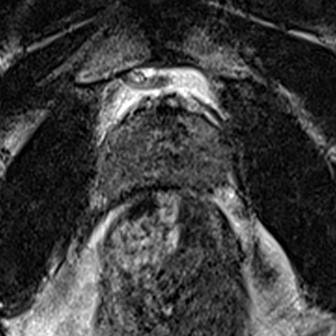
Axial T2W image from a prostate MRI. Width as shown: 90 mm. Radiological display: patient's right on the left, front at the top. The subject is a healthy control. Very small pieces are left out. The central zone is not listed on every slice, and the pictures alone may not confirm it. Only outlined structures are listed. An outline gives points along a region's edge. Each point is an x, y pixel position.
Findings: The peripheral zone lies on both sides: on the right at outline 144,111 149,116 145,185 117,200 100,200 96,177 102,165 102,150; on the left at outline 186,115 199,115 214,126 227,151 227,176 214,189 184,184 178,175. Transition zone: outline 153,114 185,120 185,150 176,170 154,172 144,163. Anterior fibromuscular stroma (AFMS): outline 153,107 183,107 187,113 184,116 153,116. The gland measures 35 mm transverse by 25 mm anteroposterior on this slice. About 20% of the gland's area here is transition zone.